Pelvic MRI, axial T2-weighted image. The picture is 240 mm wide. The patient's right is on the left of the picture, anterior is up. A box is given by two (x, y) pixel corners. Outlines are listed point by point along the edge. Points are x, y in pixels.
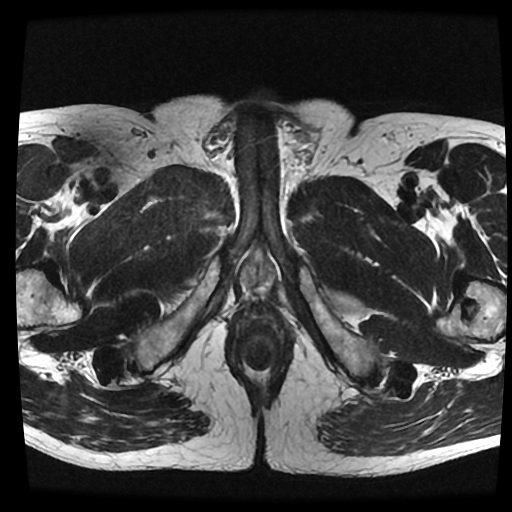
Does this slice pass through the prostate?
No. The slice is inferior to the prostate apex.